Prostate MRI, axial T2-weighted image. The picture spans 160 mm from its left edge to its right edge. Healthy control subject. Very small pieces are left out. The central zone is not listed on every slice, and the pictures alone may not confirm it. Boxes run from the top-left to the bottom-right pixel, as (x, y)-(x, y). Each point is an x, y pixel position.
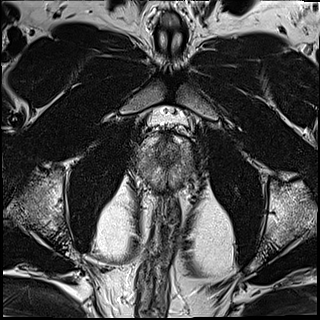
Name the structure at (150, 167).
The peripheral zone (PZ).
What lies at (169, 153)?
The transition zone (TZ).
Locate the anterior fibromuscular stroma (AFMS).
Box (162, 132)-(174, 140).